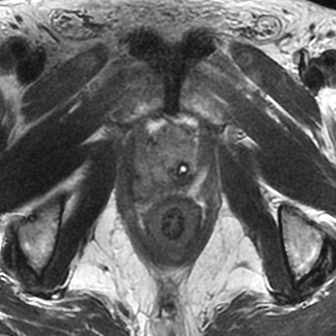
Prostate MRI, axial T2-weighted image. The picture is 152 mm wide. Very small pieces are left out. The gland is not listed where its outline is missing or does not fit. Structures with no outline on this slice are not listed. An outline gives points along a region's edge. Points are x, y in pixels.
- Position of the prostate gland: outline (169, 126) (182, 127) (199, 141) (198, 171) (179, 187) (160, 184) (145, 160) (153, 137).
- Position of the periprostatic adipose tissue: outline (174, 113) (192, 114) (197, 118) (198, 126) (191, 127) (186, 124) (173, 124) (162, 127) (152, 133) (146, 131) (146, 122) (149, 118) (157, 118). It is outlined anterior to the prostate.
- The lesion (gland on both sides of the midline): outline (170, 128) (190, 135) (197, 145) (195, 165) (182, 164) (177, 170) (177, 174) (187, 176) (179, 185) (163, 181) (147, 160) (154, 142). Size on this slice: 25 x 21 mm. It occupies about 75% of the gland on this slice.